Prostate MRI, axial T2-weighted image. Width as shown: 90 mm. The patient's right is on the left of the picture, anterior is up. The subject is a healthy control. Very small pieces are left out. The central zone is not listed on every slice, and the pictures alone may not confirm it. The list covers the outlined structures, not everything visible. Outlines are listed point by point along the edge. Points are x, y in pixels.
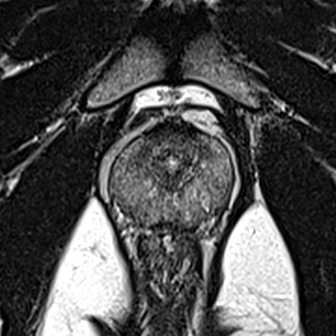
{"peripheral zone (PZ)": "right outline 140,137 147,140 145,170 149,181 170,199 170,206 147,226 125,214 110,192 114,162; left outline 200,136 220,140 229,151 231,194 214,218 189,222 177,208 177,198 200,172", "transition zone": "outline 162,140 184,140 198,150 199,172 184,190 165,192 149,180 145,158", "anterior fibromuscular stroma (AFMS)": "outline 161,125 186,125 198,135 187,138 181,134 170,134 165,138 154,138 146,131", "transition zone share": "about 25% of the gland's area", "peripheral zone signal": "hyperintense to the transition zone"}